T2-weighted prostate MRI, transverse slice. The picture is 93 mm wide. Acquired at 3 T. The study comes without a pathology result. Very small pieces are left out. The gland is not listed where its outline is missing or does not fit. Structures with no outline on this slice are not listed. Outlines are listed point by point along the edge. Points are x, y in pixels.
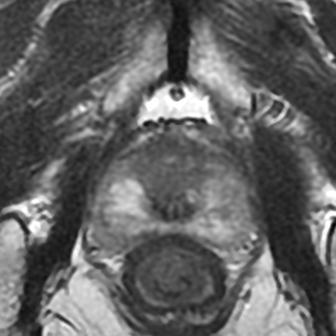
Position of the prostate: outline (175, 127) (215, 132) (245, 161) (254, 214) (230, 248) (113, 238) (94, 221) (97, 182) (113, 149) (136, 134). Position of the central gland: outline (167, 133) (200, 142) (214, 168) (208, 204) (186, 225) (152, 216) (132, 179) (135, 149). The periprostatic fat is at outline (178, 79) (190, 79) (210, 94) (219, 112) (219, 126) (215, 130) (187, 125) (132, 128) (132, 110) (139, 98) (156, 84). It lies anterior to the gland. Anterior midline fat thickness: 12 mm. Its area is about 0.2 times that of the gland on this slice. The lesion (right anterior central gland, crossing the midline): outline (167, 140) (183, 140) (188, 150) (185, 172) (174, 182) (158, 177) (151, 164) (154, 147). It measures 12 x 10 mm. On this slice the prostate is 44 mm wide and 33 mm front to back. The central gland makes up about 35% of the gland's cross-section.